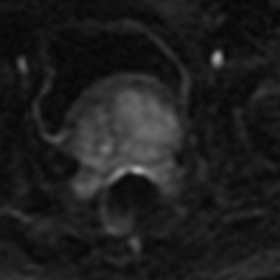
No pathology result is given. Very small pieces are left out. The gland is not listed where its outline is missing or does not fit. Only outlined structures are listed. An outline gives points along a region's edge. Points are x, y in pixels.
DWI of the prostate at b = 1500 s/mm², axial slice. Position of the prostate gland: outline (125, 73) (159, 79) (175, 96) (190, 132) (190, 151) (184, 161) (151, 180) (108, 180) (75, 170) (59, 146) (59, 119) (69, 101) (87, 83). No lesion is outlined on this slice.